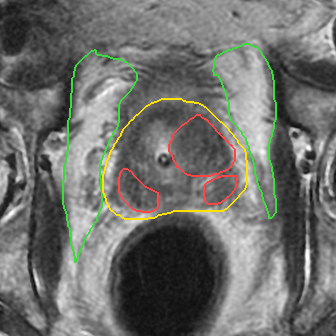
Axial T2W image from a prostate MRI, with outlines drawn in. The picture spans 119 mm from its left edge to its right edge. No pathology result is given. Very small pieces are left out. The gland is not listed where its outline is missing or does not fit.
Green: the periprostatic fat. The yellow line outlines the prostate. Red: a lesion in the left side of the gland, in 2 parts on this slice and a lesion in the right posterior gland.